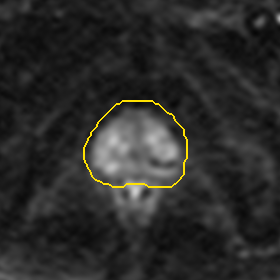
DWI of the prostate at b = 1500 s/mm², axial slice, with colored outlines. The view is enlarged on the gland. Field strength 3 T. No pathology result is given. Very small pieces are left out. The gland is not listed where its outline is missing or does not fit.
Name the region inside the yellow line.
The prostate.